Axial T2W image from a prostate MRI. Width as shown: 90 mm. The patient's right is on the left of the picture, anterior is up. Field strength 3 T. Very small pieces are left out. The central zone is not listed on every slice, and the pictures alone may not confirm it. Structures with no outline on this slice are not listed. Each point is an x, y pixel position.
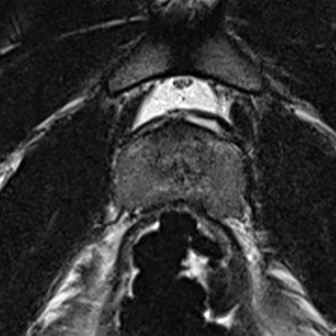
Findings: Peripheral zone: right part (136, 181); left part (227, 191). Position of the transition zone (TZ): (186, 162). Anterior fibromuscular stroma (AFMS): (171, 129). The gland measures 35 mm transverse by 25 mm anteroposterior on this slice.